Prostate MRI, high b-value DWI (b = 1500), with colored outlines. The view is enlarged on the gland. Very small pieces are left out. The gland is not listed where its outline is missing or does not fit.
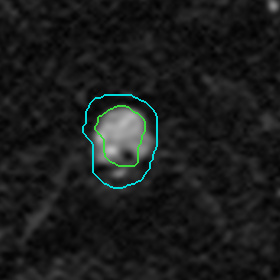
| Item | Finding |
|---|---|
| Cyan | prostate |
| Green | a lesion in the gland on both sides of the midline |
The lesion is markedly hyperintense to the adjacent prostate tissue.